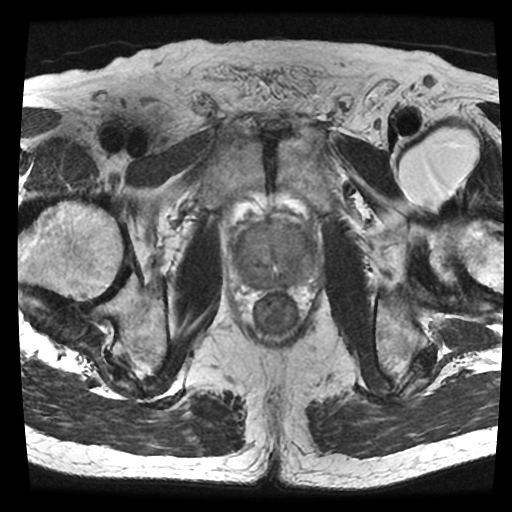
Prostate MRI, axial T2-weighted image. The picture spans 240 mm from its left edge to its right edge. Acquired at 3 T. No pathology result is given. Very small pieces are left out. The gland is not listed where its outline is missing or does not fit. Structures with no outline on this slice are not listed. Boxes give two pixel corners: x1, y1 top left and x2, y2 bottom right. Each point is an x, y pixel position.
- Position of the prostate: box x1=229 y1=213 x2=323 y2=291.
- The periprostatic adipose tissue is at (251, 202). It is outlined anterior to and on both sides of the prostate. Anterior midline fat thickness: 8 mm.
- Lesion 1 is in the right posterior gland, at (256, 268). It measures 16 x 11 mm.
- Lesion 2 (left posterior gland): (302, 265). It measures 15 x 13 mm.
- On this slice the prostate is 44 mm wide and 37 mm front to back.